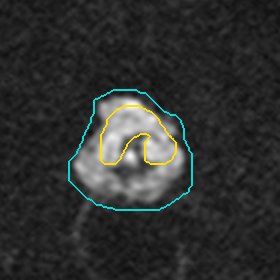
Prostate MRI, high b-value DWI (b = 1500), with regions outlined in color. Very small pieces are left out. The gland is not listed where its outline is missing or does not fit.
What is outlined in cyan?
The prostate.
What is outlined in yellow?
A lesion in the gland on both sides of the midline.
The lesion is hyperintense to the adjacent prostate tissue.